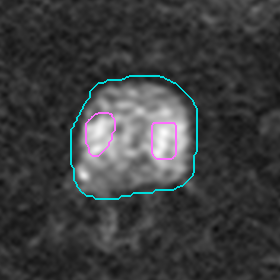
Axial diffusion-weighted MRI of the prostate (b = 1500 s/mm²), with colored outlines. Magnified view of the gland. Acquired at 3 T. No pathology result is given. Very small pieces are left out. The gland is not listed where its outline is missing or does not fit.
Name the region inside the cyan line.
The prostate.
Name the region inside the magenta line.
A lesion in the left side of the gland and a lesion in the right side of the gland.